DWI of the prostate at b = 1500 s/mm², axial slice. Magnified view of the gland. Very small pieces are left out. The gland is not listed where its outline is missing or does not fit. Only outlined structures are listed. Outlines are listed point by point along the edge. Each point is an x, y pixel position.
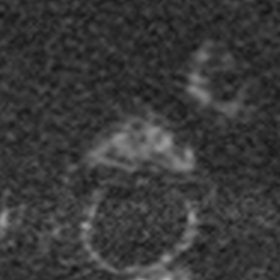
Findings: Position of the prostate: outline 129,97 153,97 211,134 217,152 217,171 211,183 179,195 135,175 101,171 92,162 92,128 105,112. The lesion is in the left side of the gland, at outline 162,130 174,130 181,139 192,139 202,146 202,171 196,177 170,181 161,174 149,156 149,143. Relative to the tissue around it, it is hyperintense.